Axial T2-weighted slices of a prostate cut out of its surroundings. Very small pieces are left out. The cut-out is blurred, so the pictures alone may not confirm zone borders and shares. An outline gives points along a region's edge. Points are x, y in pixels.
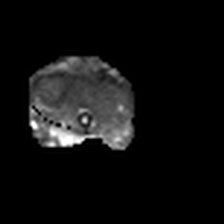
Picture 1. The peripheral zone is at outline (30, 102) (32, 107) (39, 114) (57, 126) (67, 127) (89, 136) (96, 136) (102, 132) (112, 132) (126, 124) (134, 124) (134, 138) (124, 150) (111, 149) (100, 138) (87, 138) (81, 144) (75, 144) (72, 147) (42, 147) (32, 136) (32, 128) (29, 124).
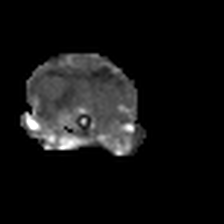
Picture 2. The peripheral zone is at outline (34, 110) (48, 123) (69, 132) (112, 132) (140, 124) (146, 137) (132, 156) (114, 156) (100, 147) (45, 150) (21, 126) (21, 115).
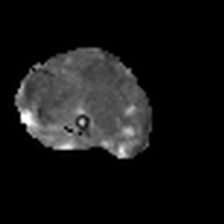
Picture 3. Peripheral zone: outline (31, 69) (32, 76) (26, 84) (26, 99) (30, 111) (45, 123) (64, 127) (69, 132) (81, 135) (112, 135) (136, 126) (151, 107) (152, 131) (149, 135) (149, 146) (131, 159) (117, 158) (100, 147) (93, 147) (89, 150) (54, 150) (51, 147) (45, 147) (27, 132) (26, 126) (21, 123) (20, 113) (15, 105) (15, 95) (21, 80) (29, 73).
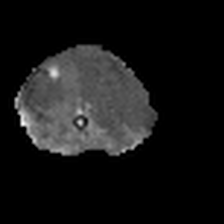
Picture 4. The peripheral zone is at outline (20, 93) (21, 99) (34, 120) (78, 138) (112, 138) (116, 135) (124, 135) (132, 132) (149, 116) (152, 110) (157, 112) (158, 119) (152, 129) (152, 134) (133, 150) (128, 150) (117, 156) (108, 155) (103, 150) (87, 150) (76, 156) (64, 156) (60, 153) (40, 150) (33, 144) (27, 135) (26, 128) (21, 126) (20, 116) (15, 108) (15, 98).
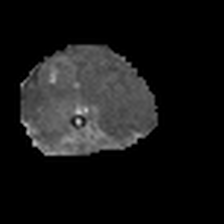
Picture 5. Peripheral zone: outline (22, 107) (42, 126) (49, 127) (54, 132) (83, 138) (87, 141) (109, 141) (113, 138) (133, 135) (145, 126) (149, 121) (149, 116) (156, 113) (158, 125) (145, 138) (139, 139) (136, 144) (124, 150) (101, 150) (88, 156) (46, 156) (33, 146) (32, 140) (27, 135) (26, 128) (21, 123).
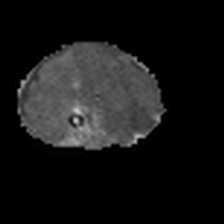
Picture 6. Position of the central gland: outline (74, 42) (116, 45) (154, 74) (166, 111) (145, 138) (130, 147) (113, 144) (101, 150) (54, 147) (33, 138) (21, 126) (21, 81) (44, 57).
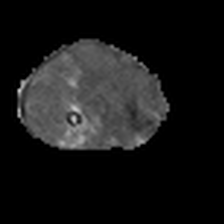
Picture 7. Central gland: outline (80, 39) (113, 45) (157, 74) (169, 111) (145, 144) (133, 150) (60, 150) (33, 138) (21, 123) (21, 81) (53, 51).
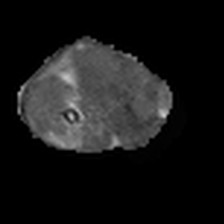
Picture 8. Position of the central gland: outline (83, 36) (137, 57) (169, 86) (172, 108) (166, 123) (145, 147) (116, 147) (100, 153) (57, 150) (33, 138) (21, 120) (21, 86) (47, 57).
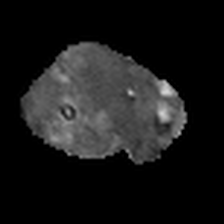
Picture 9. Position of the central gland: outline (80, 42) (99, 42) (131, 57) (178, 92) (187, 122) (160, 158) (135, 164) (121, 150) (102, 159) (82, 159) (33, 135) (21, 117) (21, 98) (68, 45).
About 90% of the outlined gland is central gland.